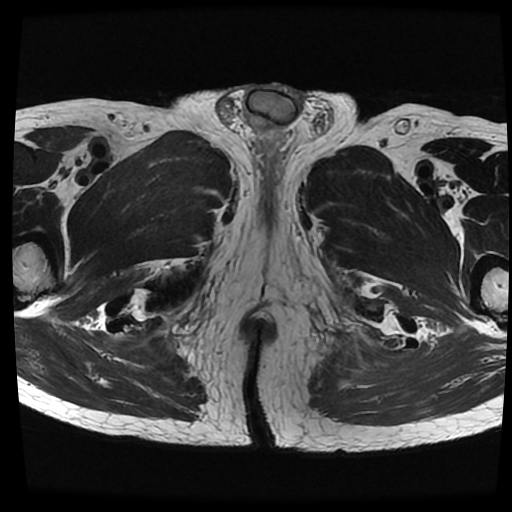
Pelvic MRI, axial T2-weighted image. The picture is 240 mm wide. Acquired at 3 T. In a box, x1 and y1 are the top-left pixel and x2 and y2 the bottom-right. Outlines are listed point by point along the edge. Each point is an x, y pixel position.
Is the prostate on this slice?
No. The slice is inferior to the prostate apex.